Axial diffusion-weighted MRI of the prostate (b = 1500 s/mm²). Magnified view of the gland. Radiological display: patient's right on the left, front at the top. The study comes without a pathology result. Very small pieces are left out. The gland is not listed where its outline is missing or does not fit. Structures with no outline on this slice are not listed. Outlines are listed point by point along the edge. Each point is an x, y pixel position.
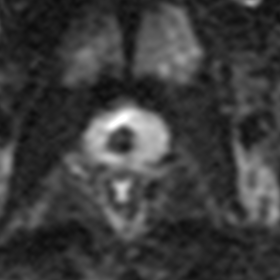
{"prostate": "outline 111,94 164,117 179,149 174,166 118,171 97,163 82,149 81,131 89,117", "lesion": "none outlined"}